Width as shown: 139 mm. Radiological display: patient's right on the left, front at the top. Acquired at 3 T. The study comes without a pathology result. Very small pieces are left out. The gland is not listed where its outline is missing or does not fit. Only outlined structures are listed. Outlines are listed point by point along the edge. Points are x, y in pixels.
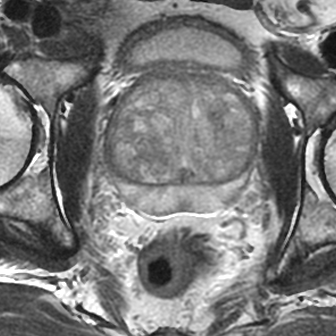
- Axial T2W image from a prostate MRI.
- The slice passes through the prostate at the mid-gland.
- Position of the prostate gland: outline (171, 69) (209, 69) (237, 86) (257, 111) (266, 161) (253, 187) (215, 215) (147, 223) (110, 184) (102, 162) (104, 131) (111, 107) (132, 83).
- The central gland is at outline (159, 82) (201, 83) (241, 97) (255, 143) (244, 174) (202, 189) (156, 192) (135, 187) (111, 170) (117, 113) (131, 93).
- This slice has no outlined lesion.
- The gland measures 67 mm transverse by 62 mm anteroposterior on this slice.